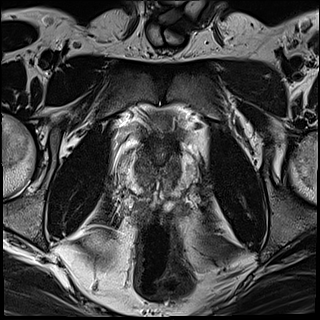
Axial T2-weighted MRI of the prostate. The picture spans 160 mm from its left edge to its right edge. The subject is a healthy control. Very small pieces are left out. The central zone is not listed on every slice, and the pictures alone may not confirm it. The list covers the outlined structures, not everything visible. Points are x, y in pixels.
The peripheral zone (PZ) lies on both sides: on the right at (126, 169); on the left at (187, 162). The transition zone (TZ) is at (159, 153). The central zone (CZ) is at (167, 175). On this slice the prostate is 40 mm wide and 27 mm front to back. About 20% of the gland's area here is transition zone. The peripheral zone has higher T2 signal than the transition zone.